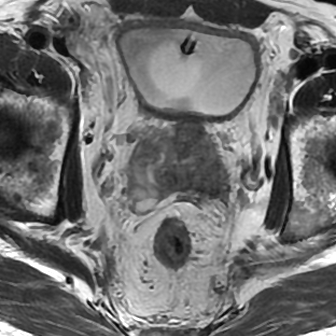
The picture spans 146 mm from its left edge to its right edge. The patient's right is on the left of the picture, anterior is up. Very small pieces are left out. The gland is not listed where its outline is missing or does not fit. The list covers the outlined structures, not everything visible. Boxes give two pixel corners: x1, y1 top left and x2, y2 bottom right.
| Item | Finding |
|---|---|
| Study | Axial T2W image from a prostate MRI |
| Level | base |
| Prostate | box x1=125 y1=120 x2=239 y2=214 |
| Lesion | left side of the gland, crossing the midline; box x1=156 y1=127 x2=230 y2=201; 37 x 31 mm; about 50% of the gland's cross-section; hypointense to the adjacent tissue |